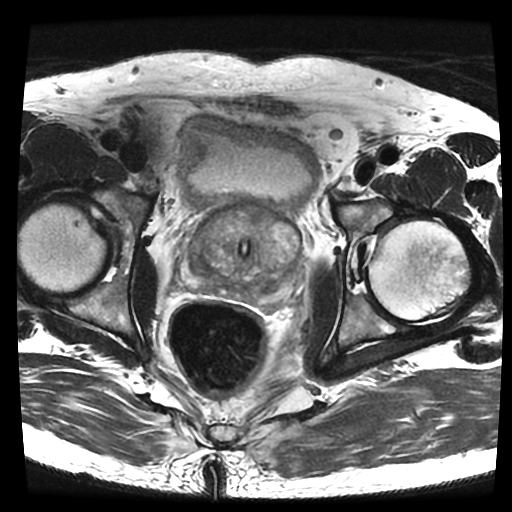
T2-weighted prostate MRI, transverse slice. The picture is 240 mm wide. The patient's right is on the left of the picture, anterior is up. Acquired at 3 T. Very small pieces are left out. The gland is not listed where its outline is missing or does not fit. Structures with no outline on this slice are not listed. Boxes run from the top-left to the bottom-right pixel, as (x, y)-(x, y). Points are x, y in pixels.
- The prostate is at box (176, 197)-(307, 315).
- Central gland: (250, 246).
- The periprostatic adipose tissue appears in 2 pieces: (172, 208); (318, 216). It is outlined on both sides of the prostate.
- No lesion is outlined on this slice.
- The gland measures 61 mm transverse by 55 mm anteroposterior on this slice.